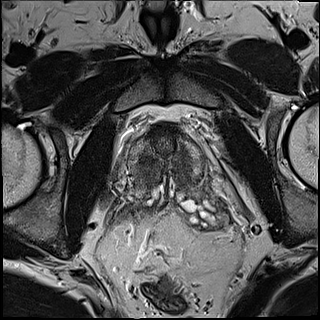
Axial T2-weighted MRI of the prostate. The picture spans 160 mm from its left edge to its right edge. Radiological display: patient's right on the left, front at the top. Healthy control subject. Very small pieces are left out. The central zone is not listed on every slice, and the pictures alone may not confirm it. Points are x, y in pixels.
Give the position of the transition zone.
(164, 145).
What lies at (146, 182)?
The peripheral zone (PZ).
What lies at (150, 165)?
The central zone (CZ).